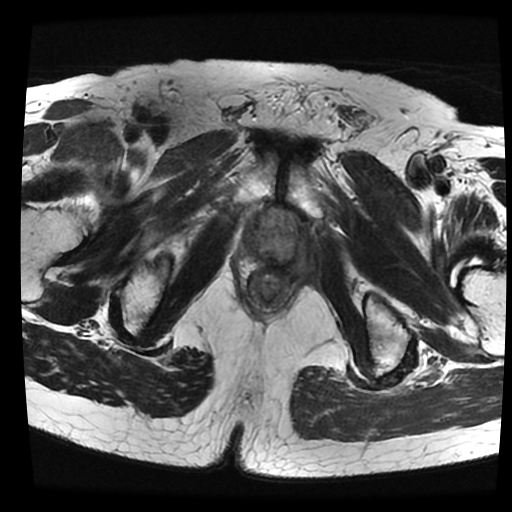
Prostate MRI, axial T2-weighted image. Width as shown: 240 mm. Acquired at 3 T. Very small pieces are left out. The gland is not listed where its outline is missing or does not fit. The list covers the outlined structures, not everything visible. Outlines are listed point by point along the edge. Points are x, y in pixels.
Level: apex. Prostate gland: outline (272, 203) (304, 212) (317, 230) (324, 254) (318, 290) (299, 290) (242, 257) (245, 221). The lesion is in the left side of the gland, at outline (303, 223) (307, 223) (311, 229) (318, 254) (318, 278) (314, 284) (301, 283) (288, 269) (288, 261) (296, 250) (299, 229). It measures 29 x 14 mm. Relative to the tissue around it, it is hypointense. The gland measures 38 mm transverse by 41 mm anteroposterior on this slice.